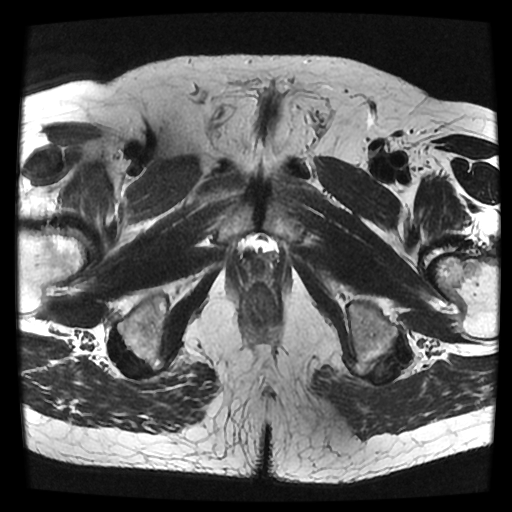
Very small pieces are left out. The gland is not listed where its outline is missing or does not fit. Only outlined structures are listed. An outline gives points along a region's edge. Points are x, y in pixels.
{"study": "Prostate MRI, axial T2-weighted image", "level": "apex", "prostate": "outline 251,246 261,251 277,248 282,252 282,269 273,281 246,284 241,280 237,256 242,247", "periprostatic fat": "outline 252,227 264,228 274,233 280,238 280,246 261,251 252,246 236,248 238,235; anterior to the gland", "lesion": "anterior gland on both sides of the midline; outline 245,249 255,250 261,254 277,252 278,257 274,263 267,263 261,260 258,262 247,262 243,258; about 25% of the gland's cross-section"}